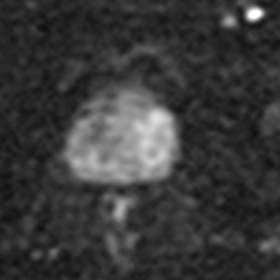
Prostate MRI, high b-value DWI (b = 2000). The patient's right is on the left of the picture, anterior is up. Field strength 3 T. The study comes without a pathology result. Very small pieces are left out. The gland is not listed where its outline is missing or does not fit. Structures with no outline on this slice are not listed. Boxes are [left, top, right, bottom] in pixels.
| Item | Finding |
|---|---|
| Prostate | box [54, 76, 194, 190] |
| Lesion | left side of the gland; box [124, 105, 179, 175]; about 25% of the gland's cross-section; hyperintense to the adjacent tissue |